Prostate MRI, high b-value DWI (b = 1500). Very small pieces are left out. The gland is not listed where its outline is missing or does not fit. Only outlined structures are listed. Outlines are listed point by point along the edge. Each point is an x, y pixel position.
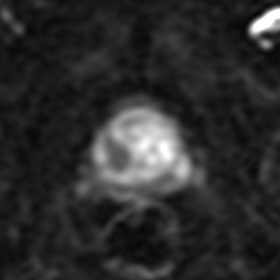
Findings: The prostate gland is at outline 117,92 162,92 189,115 204,145 208,176 188,202 135,213 101,205 83,183 75,164 79,137 97,105. No lesion is outlined on this slice.